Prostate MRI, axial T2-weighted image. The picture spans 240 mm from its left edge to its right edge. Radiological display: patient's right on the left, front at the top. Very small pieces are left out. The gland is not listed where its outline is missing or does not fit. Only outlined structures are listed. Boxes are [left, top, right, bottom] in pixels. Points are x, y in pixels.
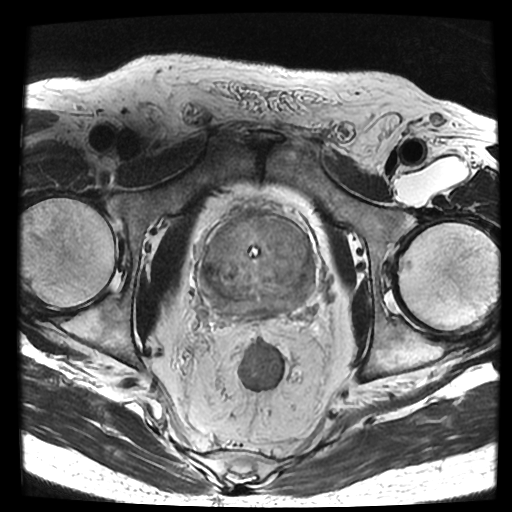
The prostate gland is at box [195, 209, 315, 318]. The central gland is at (260, 255). Position of the periprostatic adipose tissue: (233, 197). It lies anterior to and on both sides of the gland. Fat-to-gland area ratio on this slice: about 0.7. This slice has no outlined lesion.